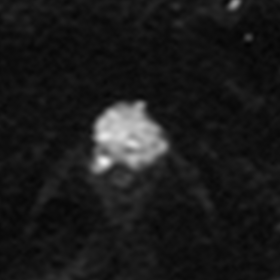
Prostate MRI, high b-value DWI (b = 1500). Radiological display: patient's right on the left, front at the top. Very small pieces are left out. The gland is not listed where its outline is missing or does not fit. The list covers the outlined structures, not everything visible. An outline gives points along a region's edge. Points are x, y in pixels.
Findings: Position of the prostate gland: outline (105, 86) (146, 86) (171, 120) (180, 138) (180, 161) (161, 177) (128, 180) (109, 189) (90, 189) (77, 179) (74, 141) (80, 134) (80, 108). The lesion is in the right side of the gland, at outline (111, 98) (131, 102) (134, 131) (130, 140) (110, 148) (116, 154) (116, 176) (102, 180) (83, 167) (83, 150) (93, 142) (89, 136) (89, 114). It takes up about 30% of the gland's cross-section. It is markedly hyperintense to the adjacent prostate tissue.